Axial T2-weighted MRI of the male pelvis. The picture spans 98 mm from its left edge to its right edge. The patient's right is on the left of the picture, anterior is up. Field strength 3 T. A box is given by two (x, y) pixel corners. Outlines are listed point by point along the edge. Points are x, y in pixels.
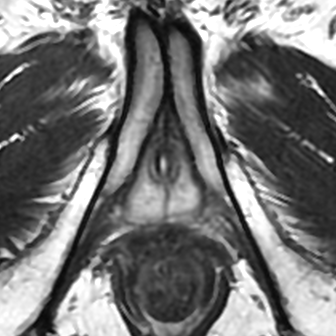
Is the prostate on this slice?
The prostate is not on this slice. The slice is inferior to the prostate apex.